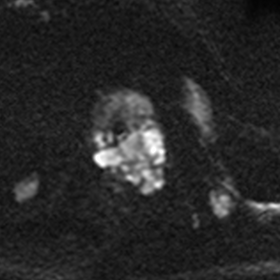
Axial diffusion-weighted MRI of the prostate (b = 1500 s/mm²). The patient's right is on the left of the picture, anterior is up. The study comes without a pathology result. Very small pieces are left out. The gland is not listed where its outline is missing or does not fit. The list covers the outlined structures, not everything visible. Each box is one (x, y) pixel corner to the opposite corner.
{"prostate gland": "box (83, 82) to (177, 204)", "lesion": "left side of the gland, crossing the midline; box (92, 124) to (170, 199); about 45% of the gland's cross-section; markedly hyperintense to the adjacent tissue"}